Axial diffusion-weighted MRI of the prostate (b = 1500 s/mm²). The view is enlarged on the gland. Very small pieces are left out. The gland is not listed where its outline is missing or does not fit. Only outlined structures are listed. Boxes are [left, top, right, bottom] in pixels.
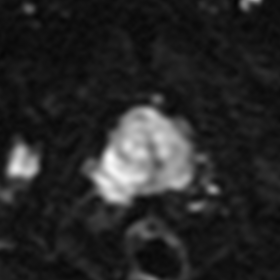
{"prostate": "box [68, 94, 208, 218]", "lesion": "right posterior gland; box [78, 141, 152, 211]; about 25% of the gland's cross-section; hyperintense to the adjacent tissue"}